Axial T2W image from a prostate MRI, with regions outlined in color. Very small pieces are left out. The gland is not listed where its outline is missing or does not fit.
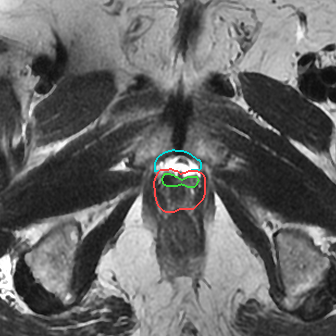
- Cyan: the periprostatic adipose tissue.
- Outlined in red: the prostate.
- Green: a lesion in the anterior gland on both sides of the midline.
Level: apex.